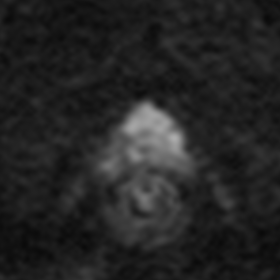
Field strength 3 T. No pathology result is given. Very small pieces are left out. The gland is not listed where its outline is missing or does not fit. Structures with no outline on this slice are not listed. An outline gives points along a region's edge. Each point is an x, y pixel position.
Prostate MRI, high b-value DWI (b = 1500). Position of the prostate gland: outline (152, 86) (185, 103) (186, 115) (208, 149) (204, 183) (192, 190) (80, 189) (74, 164) (91, 128) (124, 95). The lesion (gland on both sides of the midline): outline (137, 97) (153, 97) (181, 118) (185, 146) (179, 155) (138, 152) (116, 139) (116, 121). It takes up about 30% of the gland's cross-section. It is markedly hyperintense to the adjacent prostate tissue.